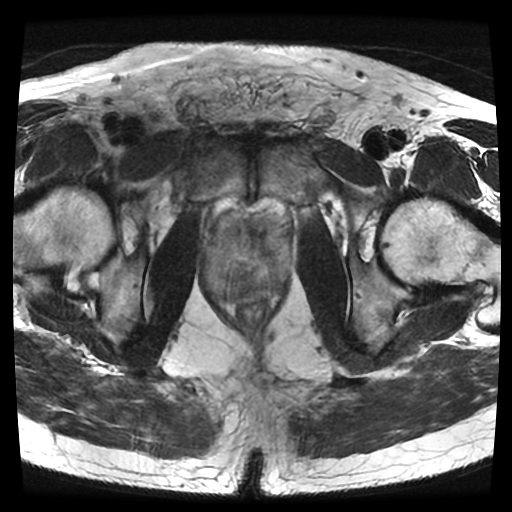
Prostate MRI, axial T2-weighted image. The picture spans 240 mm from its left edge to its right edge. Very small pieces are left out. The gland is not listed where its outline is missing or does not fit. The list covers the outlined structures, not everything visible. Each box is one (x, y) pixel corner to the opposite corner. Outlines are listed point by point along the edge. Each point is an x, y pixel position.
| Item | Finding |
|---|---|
| Level | apex |
| Prostate | box (203, 209) to (294, 299) |
| Periprostatic fat | outline 228,195 240,196 249,204 263,197 277,197 286,203 287,211 281,215 274,215 270,213 245,213 236,209 221,214 204,231 199,231 200,221 207,205 215,198; anterior to the gland; 5 mm thick in the anterior midline |
| Lesion | left anterior gland; box (242, 216) to (288, 253); 23 x 17 mm |
| Gland size | 43 x 42 mm (transverse x anteroposterior) |